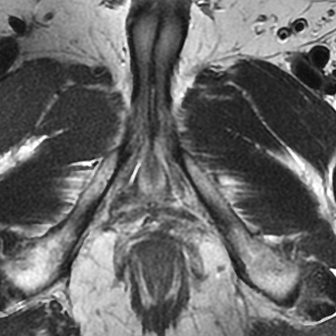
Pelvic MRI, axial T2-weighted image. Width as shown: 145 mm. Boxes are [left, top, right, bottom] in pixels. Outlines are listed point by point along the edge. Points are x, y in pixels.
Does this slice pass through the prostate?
No. The slice lies below the apex of the gland.